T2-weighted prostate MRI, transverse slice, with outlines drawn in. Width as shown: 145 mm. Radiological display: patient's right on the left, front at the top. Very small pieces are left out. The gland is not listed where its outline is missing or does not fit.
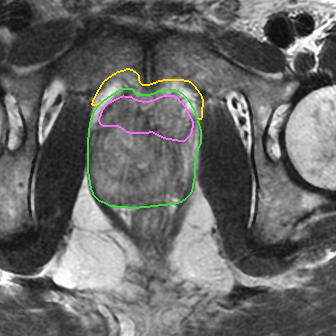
Outlines: The yellow line outlines the periprostatic adipose tissue. Green: the prostate gland. Outlined in magenta: a lesion in the anterior gland on both sides of the midline.